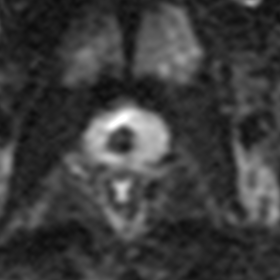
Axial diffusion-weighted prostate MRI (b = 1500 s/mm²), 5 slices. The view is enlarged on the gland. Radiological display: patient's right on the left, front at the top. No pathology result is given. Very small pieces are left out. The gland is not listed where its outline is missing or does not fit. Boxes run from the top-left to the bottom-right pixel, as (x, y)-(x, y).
Picture 1. The prostate is at box (82, 95)-(178, 170).
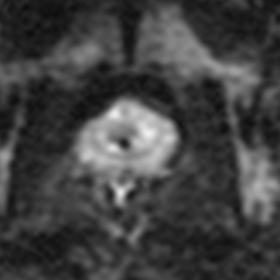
Picture 2. Prostate: box (75, 98)-(181, 180).
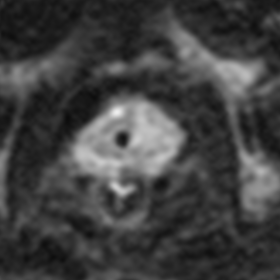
Picture 3. Position of the prostate: box (79, 95)-(178, 180).
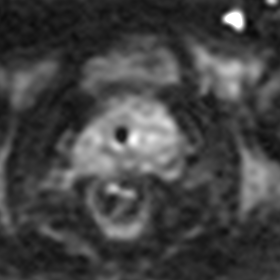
Picture 4. Position of the prostate: box (65, 88)-(195, 177).
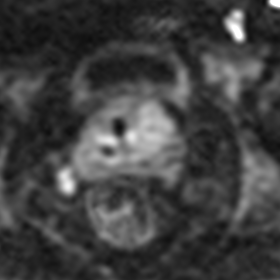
Picture 5. Prostate: box (58, 81)-(198, 204).
The prostate has its largest area on picture 5. No lesion is outlined on any slice.